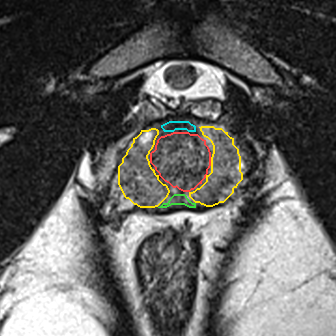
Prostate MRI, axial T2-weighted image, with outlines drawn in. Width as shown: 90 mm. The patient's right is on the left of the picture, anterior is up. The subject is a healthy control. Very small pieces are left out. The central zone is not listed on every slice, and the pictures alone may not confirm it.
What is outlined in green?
The central zone.
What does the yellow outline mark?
The peripheral zone.
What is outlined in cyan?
The anterior fibromuscular stroma.
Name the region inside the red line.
The transition zone (TZ).
The gland measures 33 mm transverse by 23 mm anteroposterior on this slice.